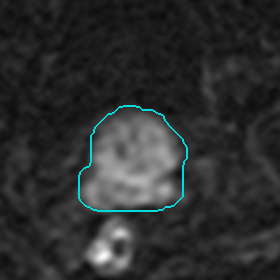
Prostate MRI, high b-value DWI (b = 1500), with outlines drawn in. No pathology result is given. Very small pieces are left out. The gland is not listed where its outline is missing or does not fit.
Outlines: The cyan line outlines the prostate gland.